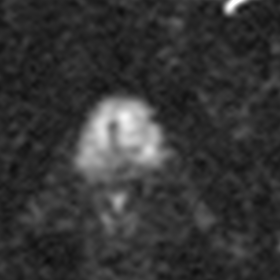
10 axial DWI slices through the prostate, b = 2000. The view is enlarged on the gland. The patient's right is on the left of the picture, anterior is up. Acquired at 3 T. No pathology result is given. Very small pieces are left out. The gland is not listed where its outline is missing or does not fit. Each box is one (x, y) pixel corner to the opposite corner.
Picture 1. Prostate: box (68, 87) to (179, 183). Lesion 1 lies in the gland on both sides of the midline: box (83, 98) to (160, 157).
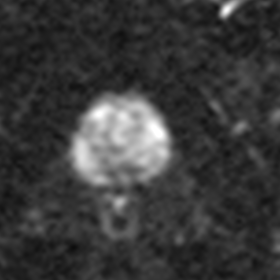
Picture 2. The prostate is at box (65, 91) to (175, 190).
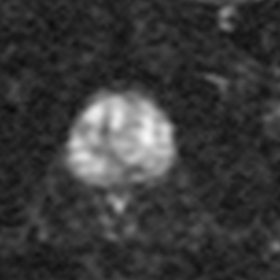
Picture 3. The prostate is at box (65, 83) to (182, 194).
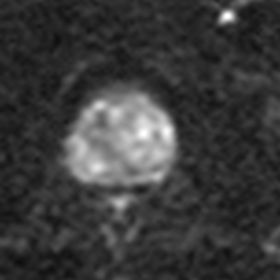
Picture 4. The prostate is at box (61, 83) to (186, 190).
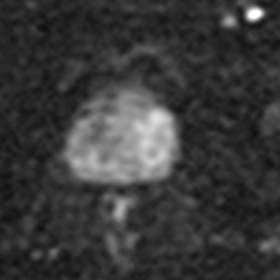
Picture 5. Prostate: box (54, 76) to (194, 190). Lesion 2 (left side of the gland): box (124, 105) to (179, 175).
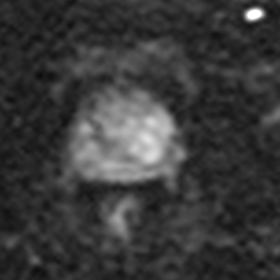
Picture 6. Position of the prostate: box (65, 80) to (186, 186). Lesion 2 (left side of the gland, crossing the midline): box (112, 113) to (175, 164).
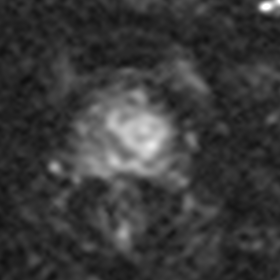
Picture 7. Prostate: box (61, 83) to (190, 183). Lesion 2 lies in the left side of the gland, crossing the midline: box (101, 102) to (175, 161).
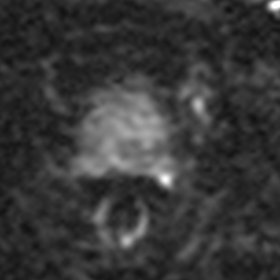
Picture 8. Position of the prostate: box (65, 87) to (175, 179).
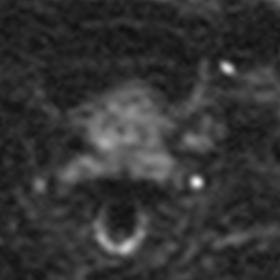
Picture 9. The prostate is at box (76, 83) to (171, 168).
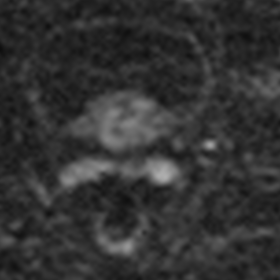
Picture 10. Position of the prostate: box (76, 91) to (179, 157).
The prostate has its largest area on picture 5. Lesion 1 is in the gland on both sides of the midline, on picture 1; hyperintense to the adjacent tissue. Lesion 2: left side of the gland, crossing the midline, outlined on pictures 5 to 7; hyperintense to the adjacent tissue on picture 5.